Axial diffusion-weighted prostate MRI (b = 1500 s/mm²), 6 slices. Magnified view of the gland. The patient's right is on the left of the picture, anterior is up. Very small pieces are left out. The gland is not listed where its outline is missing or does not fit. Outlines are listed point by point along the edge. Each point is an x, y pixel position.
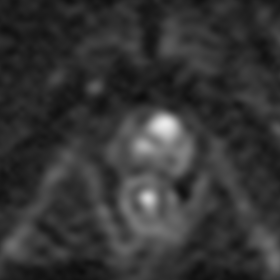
Picture 1. Position of the prostate: outline 138,87 176,87 206,107 212,160 195,186 157,191 89,167 84,141 94,116. The lesion lies in the left anterior gland, crossing the midline: outline 155,91 177,92 186,102 193,126 181,144 151,145 135,132 141,99.
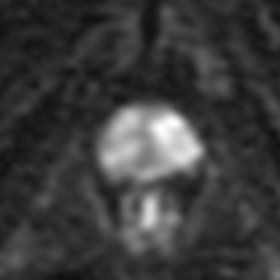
Picture 2. Prostate: outline 131,91 163,92 206,117 216,156 204,177 127,196 89,184 84,127 105,101. The lesion lies in the left side of the gland: outline 157,110 180,110 201,127 207,154 195,167 174,167 155,151 144,121.
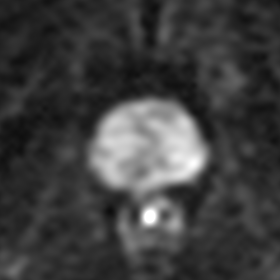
Picture 3. The prostate is at outline 148,82 168,83 207,119 212,174 199,191 111,196 89,180 89,117 110,96.
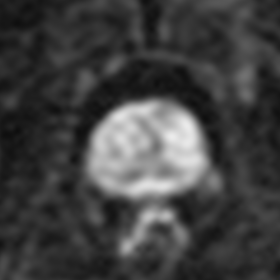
Picture 4. Position of the prostate: outline 131,90 188,102 217,136 217,174 196,200 119,206 88,190 88,131.
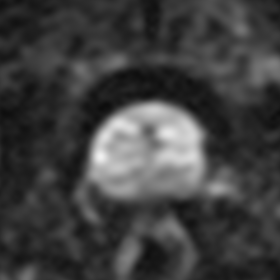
Picture 5. The prostate is at outline 136,92 185,102 210,122 215,174 201,203 161,209 101,204 80,188 75,157 90,113.
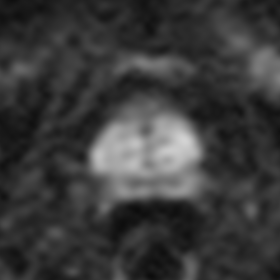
Picture 6. Position of the prostate: outline 128,73 176,82 206,112 216,150 211,175 192,199 101,205 84,189 74,162 84,117.
{"lesion": "left side of the gland; pictures 1 to 2; hyperintense to the adjacent tissue on picture 2"}